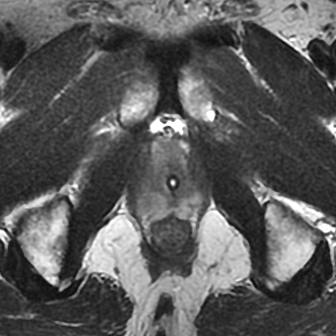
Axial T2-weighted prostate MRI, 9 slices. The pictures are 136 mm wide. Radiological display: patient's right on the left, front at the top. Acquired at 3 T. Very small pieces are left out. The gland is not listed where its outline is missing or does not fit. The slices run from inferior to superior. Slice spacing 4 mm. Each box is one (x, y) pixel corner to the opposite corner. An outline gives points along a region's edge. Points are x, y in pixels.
Picture 1, apex. Lesion 1 is in the right anterior gland, crossing the midline, at outline 165,137 181,139 185,156 180,159 179,169 165,173 161,191 148,192 145,185 129,186 129,178 142,167 149,148.
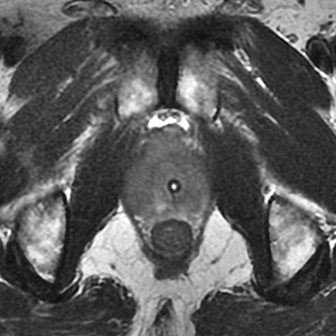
Picture 2, apex. Lesion 1 is in the gland on both sides of the midline, in 2 parts on this slice, at outline 160,132 176,132 181,146 169,164 153,168 154,214 145,219 126,209 125,175 145,156 151,137; box (185, 171) to (213, 223).
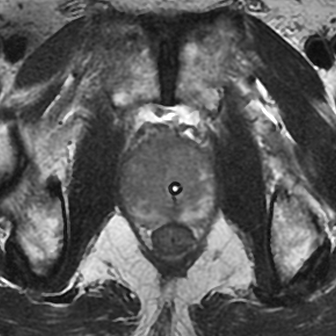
Picture 3, apex. Lesion 1 (right side of the gland, crossing the midline): box (122, 137) to (198, 200).
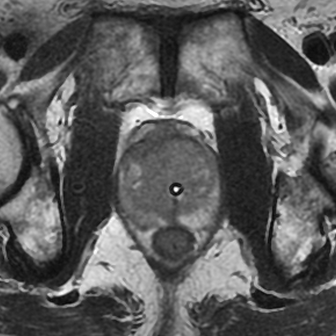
Picture 4, mid-gland. Lesion 1 is in the right side of the gland, at box (123, 136) to (169, 213).
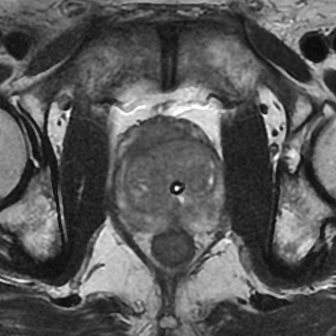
Picture 5, mid-gland. Lesion 1 is in the right side of the gland, at box (125, 152) to (171, 217).
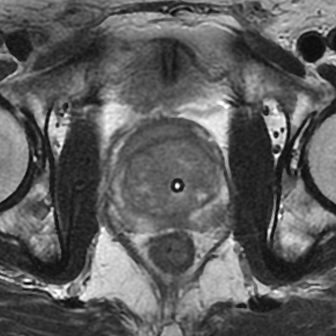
Picture 6, mid-gland. Position of the central gland: box (122, 123) to (218, 216). Lesion 1 is in the right central gland, at outline 171,129 187,129 192,142 170,149 148,150 164,165 171,203 161,209 142,208 128,193 127,176 132,169 130,156 143,148 147,139. Lesion 2 lies in the left posterior peripheral zone: box (198, 199) to (234, 228).
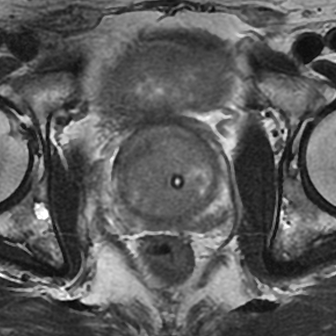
Picture 7, base. Central gland: box (117, 122) to (220, 222). Lesion 1 is in the central gland on both sides of the midline, in 2 parts on this slice, at box (133, 148) to (169, 181); box (162, 188) to (200, 216).
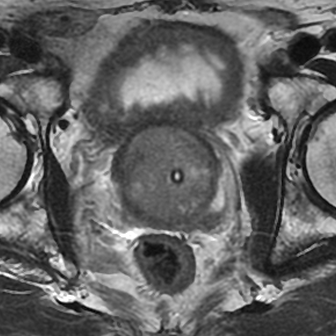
Picture 8, base. Central gland: box (117, 126) to (216, 224). Lesion 1 is in the right central gland, at box (122, 129) to (183, 220).
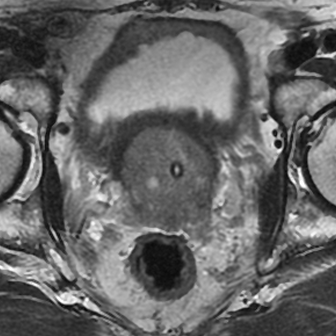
Picture 9, base. Lesion 1 is in the right anterior gland, at box (124, 127) to (173, 188).
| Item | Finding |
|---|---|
| Gland | 57 x 50 x 36 mm (transverse x anteroposterior x craniocaudal), about 56 mL |
| Lesion 1 | right side of the gland, crossing the midline, apex to base; pictures 1 to 9, about 15 mL |
| Lesion 2 | left posterior peripheral zone, mid-gland; picture 6 (17 x 11 mm), about 0.5 mL |
| Periprostatic fat | about 20 mL outlined, 0.4 times the gland's volume |